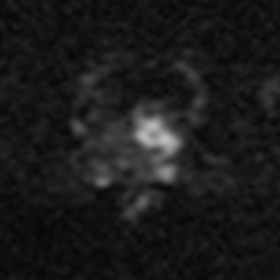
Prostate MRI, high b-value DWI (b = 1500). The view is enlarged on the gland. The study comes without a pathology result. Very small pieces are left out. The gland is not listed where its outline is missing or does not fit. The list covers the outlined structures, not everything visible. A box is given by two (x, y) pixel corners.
Prostate gland: box (75, 100)-(197, 192). The lesion lies in the left side of the gland: box (130, 111)-(182, 185). It occupies about 30% of the gland on this slice. It is markedly hyperintense to the adjacent prostate tissue.